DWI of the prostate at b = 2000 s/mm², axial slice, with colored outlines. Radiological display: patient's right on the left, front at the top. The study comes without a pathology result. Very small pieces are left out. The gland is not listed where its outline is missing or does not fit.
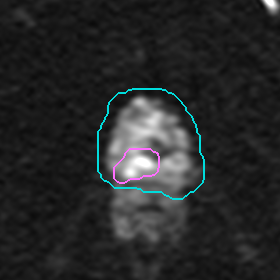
{"cyan": "prostate gland", "magenta": "a lesion in the right posterior gland"}